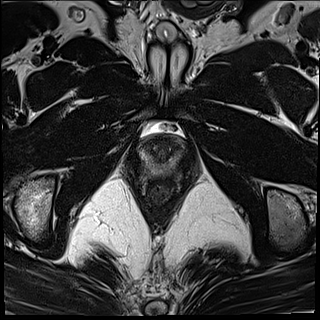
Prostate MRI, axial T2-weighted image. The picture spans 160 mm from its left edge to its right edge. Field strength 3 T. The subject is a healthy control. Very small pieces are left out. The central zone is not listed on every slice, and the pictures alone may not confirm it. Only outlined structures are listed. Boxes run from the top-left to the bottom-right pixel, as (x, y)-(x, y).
Findings: The peripheral zone is at box (138, 148)-(183, 176).